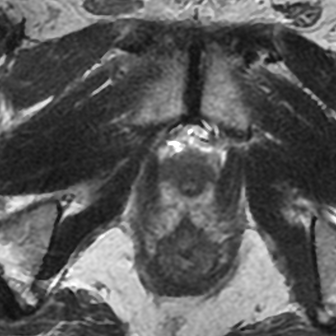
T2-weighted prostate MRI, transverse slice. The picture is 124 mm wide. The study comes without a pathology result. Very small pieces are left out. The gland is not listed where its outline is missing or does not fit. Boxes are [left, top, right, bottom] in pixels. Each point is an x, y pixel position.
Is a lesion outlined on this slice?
Yes, one.
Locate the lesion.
Box [158, 151, 209, 183].
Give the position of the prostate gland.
Box [155, 146, 222, 207].
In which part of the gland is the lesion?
In the right anterior gland, crossing the midline.
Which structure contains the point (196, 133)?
The periprostatic adipose tissue.
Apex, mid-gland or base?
Apex.